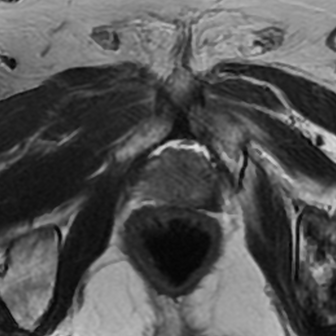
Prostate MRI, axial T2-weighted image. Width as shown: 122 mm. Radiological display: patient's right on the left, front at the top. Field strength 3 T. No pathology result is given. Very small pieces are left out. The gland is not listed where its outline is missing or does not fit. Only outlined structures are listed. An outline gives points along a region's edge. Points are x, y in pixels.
Prostate: outline (188, 147) (208, 153) (216, 165) (220, 214) (139, 195) (140, 180) (164, 151). Position of the periprostatic fat: outline (177, 138) (192, 139) (202, 143) (209, 153) (205, 154) (190, 148) (185, 150) (172, 149) (152, 159) (152, 152) (157, 146). It lies anterior to the gland. Fat-to-gland area ratio on this slice: about 0.1. The lesion lies in the left posterior gland: outline (204, 180) (216, 188) (215, 208) (193, 202) (187, 196) (190, 187). Size on this slice: 12 x 9 mm. On this slice the prostate is 29 mm wide and 23 mm front to back.